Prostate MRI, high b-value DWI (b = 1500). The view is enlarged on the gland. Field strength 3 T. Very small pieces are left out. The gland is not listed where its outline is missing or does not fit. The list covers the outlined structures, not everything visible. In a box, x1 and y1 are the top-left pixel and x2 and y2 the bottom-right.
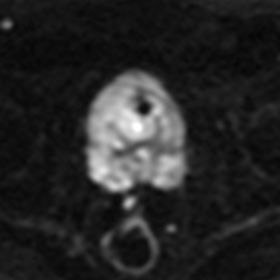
- Position of the prostate: box x1=74 y1=66 x2=191 y2=200.
- The lesion (right side of the gland): box x1=82 y1=71 x2=148 y2=188. It takes up about 45% of the gland's cross-section. It is hyperintense to the adjacent prostate tissue.